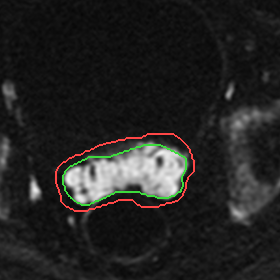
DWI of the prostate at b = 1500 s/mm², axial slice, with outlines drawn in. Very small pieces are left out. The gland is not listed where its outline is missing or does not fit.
- Red: the prostate gland.
- The green line outlines a lesion in the gland on both sides of the midline.